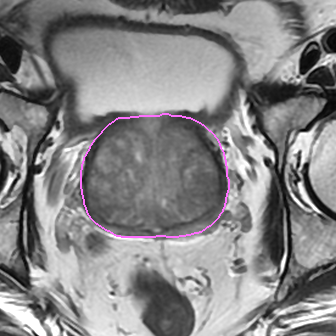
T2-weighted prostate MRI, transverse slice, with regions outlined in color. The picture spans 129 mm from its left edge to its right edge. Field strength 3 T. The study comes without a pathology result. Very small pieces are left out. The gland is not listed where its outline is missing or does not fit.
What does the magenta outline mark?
The prostate.
On this slice the prostate is 56 mm wide and 46 mm front to back.